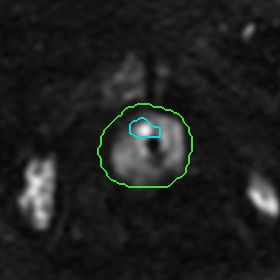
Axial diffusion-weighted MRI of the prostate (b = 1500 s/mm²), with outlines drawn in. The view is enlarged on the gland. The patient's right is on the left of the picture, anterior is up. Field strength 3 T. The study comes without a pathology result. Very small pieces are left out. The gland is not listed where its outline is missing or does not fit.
The green line outlines the prostate. Cyan: a lesion in the anterior gland on both sides of the midline.
Relative to the tissue around it, the lesion is markedly hyperintense.